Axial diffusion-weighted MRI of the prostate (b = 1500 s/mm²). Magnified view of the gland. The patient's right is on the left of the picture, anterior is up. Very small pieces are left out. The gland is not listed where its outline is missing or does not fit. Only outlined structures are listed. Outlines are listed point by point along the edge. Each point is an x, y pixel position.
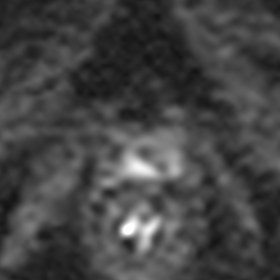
The prostate gland is at outline 144,108 173,114 195,131 202,174 189,191 164,191 148,200 103,194 101,142 111,128. The lesion is in the right side of the gland, crossing the midline, at outline 125,139 150,144 166,174 150,186 126,186 114,171 115,150. It occupies about 25% of the gland on this slice. It is markedly hyperintense to the adjacent prostate tissue.